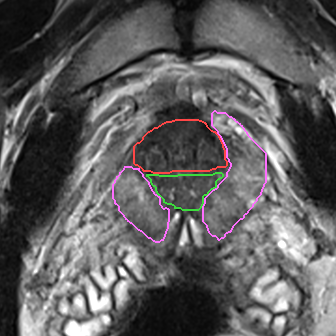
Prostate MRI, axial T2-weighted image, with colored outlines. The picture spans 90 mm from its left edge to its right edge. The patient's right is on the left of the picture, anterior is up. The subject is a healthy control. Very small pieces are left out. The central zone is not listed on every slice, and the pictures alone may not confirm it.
{"green": "central zone", "magenta": "peripheral zone", "red": "transition zone (TZ)"}